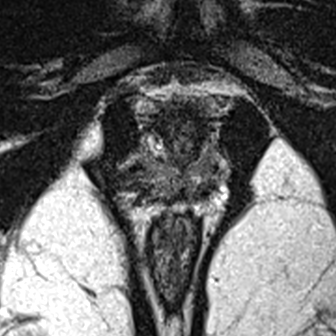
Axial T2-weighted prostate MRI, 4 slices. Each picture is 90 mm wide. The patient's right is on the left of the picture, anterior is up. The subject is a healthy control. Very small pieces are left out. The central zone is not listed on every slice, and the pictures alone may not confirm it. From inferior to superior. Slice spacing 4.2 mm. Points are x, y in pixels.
Picture 1. Peripheral zone: (177, 182).
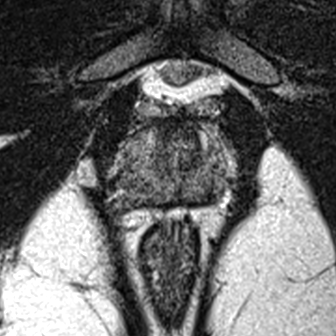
Picture 2. Position of the transition zone: (178, 149).
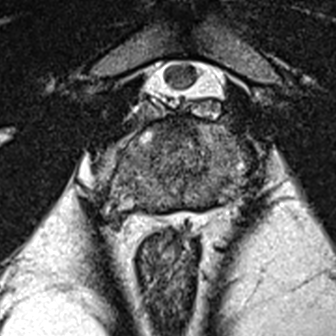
Picture 3. Transition zone: (182, 159).
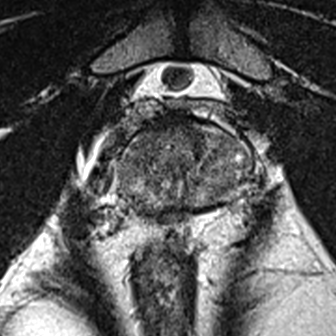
Picture 4. Transition zone: (179, 151).
- At its widest the gland measures about 33 mm transverse by 23 mm anteroposterior.
- The transition zone accounts for about 25% of the outlined gland volume.